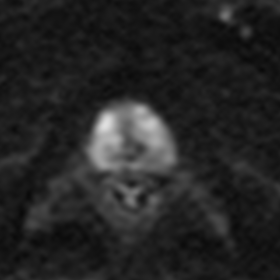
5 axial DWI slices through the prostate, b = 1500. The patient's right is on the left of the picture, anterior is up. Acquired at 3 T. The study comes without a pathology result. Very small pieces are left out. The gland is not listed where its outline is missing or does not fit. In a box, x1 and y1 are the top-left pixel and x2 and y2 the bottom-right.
Picture 1. The prostate is at box x1=83 y1=93 x2=184 y2=180. The lesion is in the right side of the gland, at box x1=90 y1=107 x2=128 y2=163.
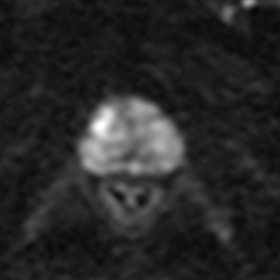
Picture 2. The prostate is at box x1=72 y1=86 x2=188 y2=180. The lesion (right side of the gland): box x1=83 y1=103 x2=128 y2=149.
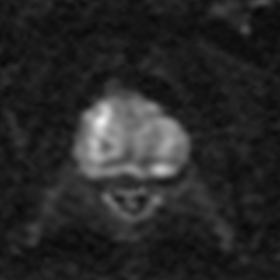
Picture 3. Prostate: box x1=65 y1=82 x2=195 y2=184. The lesion is in the right side of the gland, at box x1=79 y1=96 x2=121 y2=163.
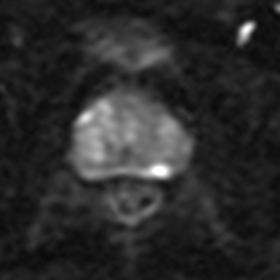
Picture 4. Prostate: box x1=65 y1=79 x2=191 y2=184. The lesion (right side of the gland): box x1=79 y1=96 x2=121 y2=163.
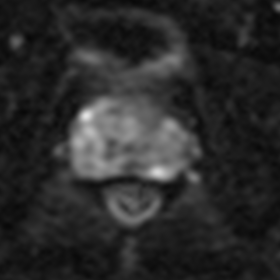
Picture 5. The prostate is at box x1=65 y1=86 x2=205 y2=187. The lesion lies in the right side of the gland: box x1=72 y1=93 x2=121 y2=163.
The prostate has its largest area on picture 5. The lesion is in the right side of the gland, on pictures 1 to 5; hyperintense to the adjacent tissue on picture 3.